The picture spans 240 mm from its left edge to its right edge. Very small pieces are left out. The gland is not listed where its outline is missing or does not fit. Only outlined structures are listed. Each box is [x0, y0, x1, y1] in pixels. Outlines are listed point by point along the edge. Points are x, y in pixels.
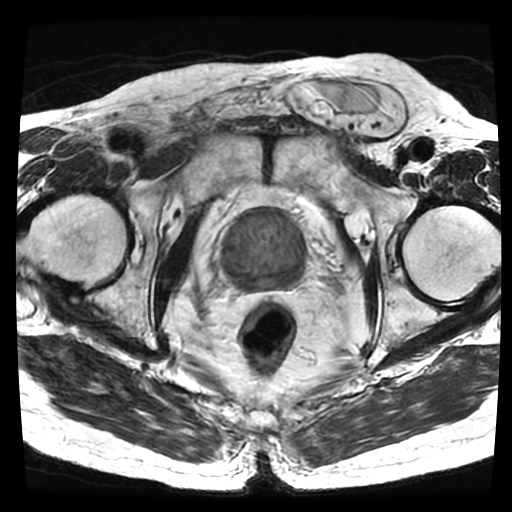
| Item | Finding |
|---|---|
| Study | Axial T2-weighted MRI of the prostate |
| Prostate | box [222, 208, 306, 293] |
| Central gland | box [228, 211, 302, 278] |
| Periprostatic adipose tissue | outline 239,181 296,191 316,207 326,225 330,247 327,270 317,282 306,283 303,278 305,238 295,217 264,203 235,215 217,236 216,252 220,267 235,297 209,297 204,293 197,267 200,222 211,199 226,186; anterior to and on both sides of the gland |
| Lesion | none outlined |